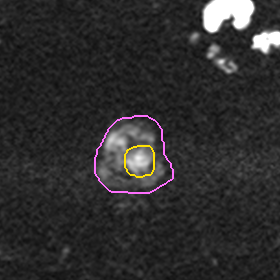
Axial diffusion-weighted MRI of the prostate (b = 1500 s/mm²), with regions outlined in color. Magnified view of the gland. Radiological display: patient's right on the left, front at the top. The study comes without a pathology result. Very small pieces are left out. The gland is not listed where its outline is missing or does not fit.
- Outlined in magenta: the prostate.
- The yellow line outlines a lesion in the left side of the gland.
Relative to the tissue around it, the lesion is markedly hyperintense.